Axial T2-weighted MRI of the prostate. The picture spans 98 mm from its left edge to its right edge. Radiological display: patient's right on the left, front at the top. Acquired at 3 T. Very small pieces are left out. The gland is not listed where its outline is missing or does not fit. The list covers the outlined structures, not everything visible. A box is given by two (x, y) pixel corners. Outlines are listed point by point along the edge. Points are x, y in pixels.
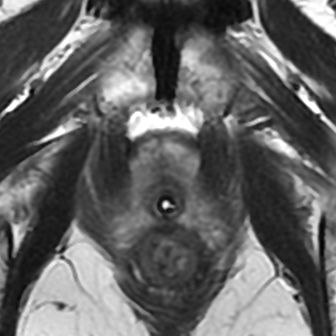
{"level": "apex", "prostate gland": "box (130, 139)-(197, 221)", "periprostatic adipose tissue": "outline (177, 101) (193, 102) (208, 108) (200, 134) (191, 136) (179, 128) (157, 128) (137, 142) (129, 138) (125, 123) (131, 109) (169, 112); anterior to the gland; 5 mm thick in the anterior midline", "lesion": "none outlined"}